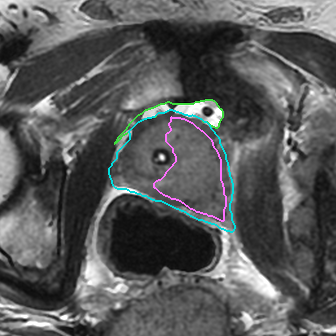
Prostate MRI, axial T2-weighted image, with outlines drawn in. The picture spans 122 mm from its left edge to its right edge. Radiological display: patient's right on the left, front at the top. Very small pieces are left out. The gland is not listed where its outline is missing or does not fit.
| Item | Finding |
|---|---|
| Green | periprostatic fat |
| Cyan | prostate |
| Magenta | a lesion in the left side of the gland |
Level: mid-gland.